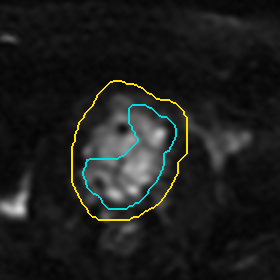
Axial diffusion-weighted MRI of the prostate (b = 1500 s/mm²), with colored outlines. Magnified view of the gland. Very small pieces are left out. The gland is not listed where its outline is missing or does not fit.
- Yellow: the prostate.
- The cyan line outlines a lesion in the gland on both sides of the midline.
The lesion is markedly hyperintense to the adjacent prostate tissue.